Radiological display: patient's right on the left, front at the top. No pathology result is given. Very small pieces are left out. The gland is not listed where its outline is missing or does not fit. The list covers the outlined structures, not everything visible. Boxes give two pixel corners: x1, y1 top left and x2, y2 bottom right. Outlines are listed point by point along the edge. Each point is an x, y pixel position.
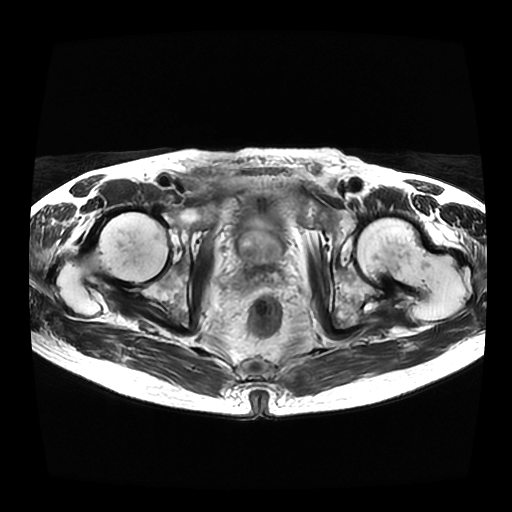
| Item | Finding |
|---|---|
| Study | Axial T2-weighted MRI of the prostate |
| Level | base |
| Prostate gland | box x1=236 y1=226 x2=282 y2=264 |
| Periprostatic fat | outline 223,225 236,225 234,245 241,257 241,264 235,276 216,280 213,279 216,260 215,239; outline 289,217 294,217 300,227 309,256 310,268 305,280 283,259 287,244 282,227; on both sides of the gland |
| Lesion | none outlined |